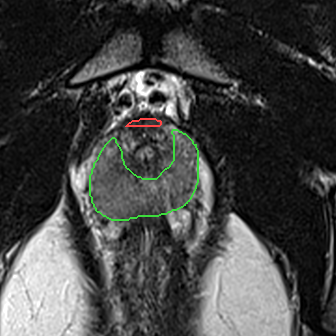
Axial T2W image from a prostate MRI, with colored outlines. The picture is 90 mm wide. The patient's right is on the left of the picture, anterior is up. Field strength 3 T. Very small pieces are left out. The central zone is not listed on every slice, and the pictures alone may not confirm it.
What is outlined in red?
The anterior fibromuscular stroma (AFMS).
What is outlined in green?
The peripheral zone (PZ).